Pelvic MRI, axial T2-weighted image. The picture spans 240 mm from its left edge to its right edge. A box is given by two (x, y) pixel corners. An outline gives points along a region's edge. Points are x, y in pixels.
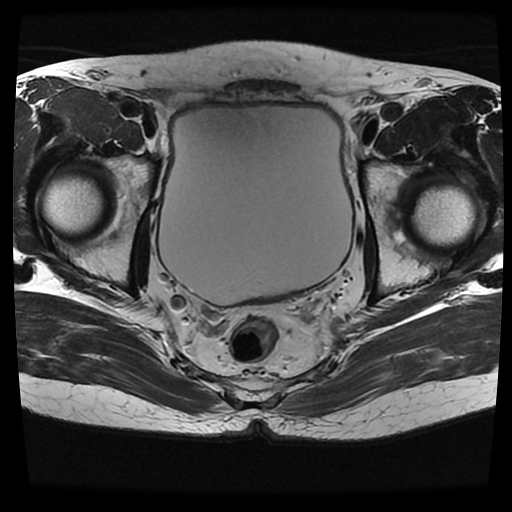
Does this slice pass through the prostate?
This slice does not pass through the prostate. The slice is superior to the prostate base.